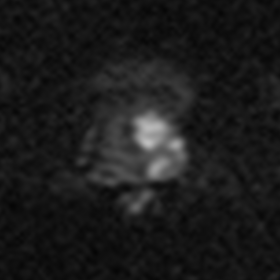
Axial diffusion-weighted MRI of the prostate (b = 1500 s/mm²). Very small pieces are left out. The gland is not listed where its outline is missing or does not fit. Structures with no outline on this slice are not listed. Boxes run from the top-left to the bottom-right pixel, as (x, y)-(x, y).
The prostate gland is at box (79, 93)-(200, 196). The lesion is in the left side of the gland, crossing the midline, at box (127, 107)-(186, 181). It takes up about 35% of the gland's cross-section. Relative to the tissue around it, it is markedly hyperintense.